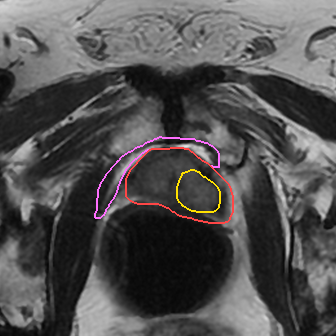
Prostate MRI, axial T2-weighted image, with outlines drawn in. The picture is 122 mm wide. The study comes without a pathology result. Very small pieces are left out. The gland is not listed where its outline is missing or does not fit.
- Magenta: the periprostatic fat.
- Red: the prostate.
- The yellow line outlines a lesion in the left side of the gland.